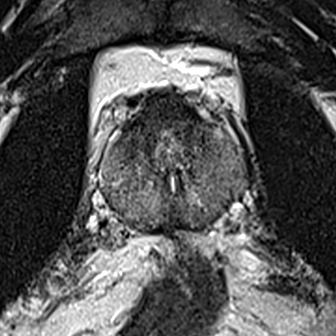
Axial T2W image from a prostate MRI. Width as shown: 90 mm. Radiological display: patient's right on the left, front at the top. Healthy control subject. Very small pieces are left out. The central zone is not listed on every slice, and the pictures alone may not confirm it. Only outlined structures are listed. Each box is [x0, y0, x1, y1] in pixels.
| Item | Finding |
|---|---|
| Peripheral zone | right box [101, 115, 163, 229]; left box [185, 125, 243, 219] |
| Transition zone | box [140, 117, 206, 173] |
| Anterior fibromuscular stroma | box [142, 104, 194, 117] |
| Gland size | 38 x 34 mm (transverse x anteroposterior) |
| Transition zone share | about 25% of the gland's area |
| Peripheral zone signal | hyperintense to the transition zone |